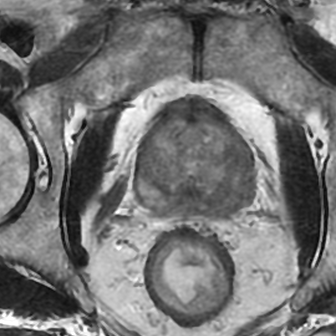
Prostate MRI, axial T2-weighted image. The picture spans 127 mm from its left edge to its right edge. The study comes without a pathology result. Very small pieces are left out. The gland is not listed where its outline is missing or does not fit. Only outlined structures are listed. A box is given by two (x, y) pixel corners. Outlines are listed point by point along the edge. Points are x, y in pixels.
This slice is at the mid-gland. Position of the prostate: box (134, 93)-(256, 220). The periprostatic adipose tissue is at (131, 225). It lies anterior to, posterior to and on both sides of the gland. The lesion is in the left posterior gland, crossing the midline, at outline (230, 133) (239, 138) (253, 163) (254, 193) (244, 207) (218, 217) (165, 215) (152, 210) (162, 197) (205, 194) (222, 176) (223, 139). Size on this slice: 42 x 25 mm. It takes up about 30% of the gland's cross-section. Relative to the tissue around it, it is mildly hypointense.